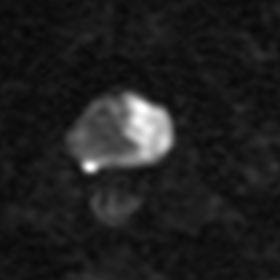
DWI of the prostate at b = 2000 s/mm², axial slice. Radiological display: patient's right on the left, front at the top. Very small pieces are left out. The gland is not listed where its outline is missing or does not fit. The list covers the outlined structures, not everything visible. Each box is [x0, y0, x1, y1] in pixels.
- Prostate: box [64, 77, 190, 176].
- The lesion is in the left side of the gland, at box [116, 88, 175, 165]. It occupies about 35% of the gland on this slice. Relative to the tissue around it, it is markedly hyperintense.